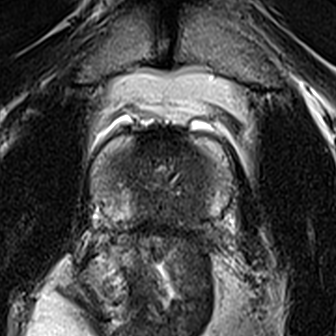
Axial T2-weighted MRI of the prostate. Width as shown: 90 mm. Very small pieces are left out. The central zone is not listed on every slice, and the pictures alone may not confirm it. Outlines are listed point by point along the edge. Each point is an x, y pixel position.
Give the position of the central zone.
Outline (146, 203) (179, 203) (188, 206) (200, 215) (201, 227) (193, 231) (180, 231) (165, 225) (141, 227) (136, 221).
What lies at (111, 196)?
The peripheral zone.
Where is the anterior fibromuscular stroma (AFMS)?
Outline (155, 130) (185, 132) (196, 143) (196, 150) (189, 153) (176, 147) (136, 146) (144, 132).
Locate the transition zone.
Outline (150, 148) (199, 156) (209, 194) (177, 205) (133, 199) (127, 164).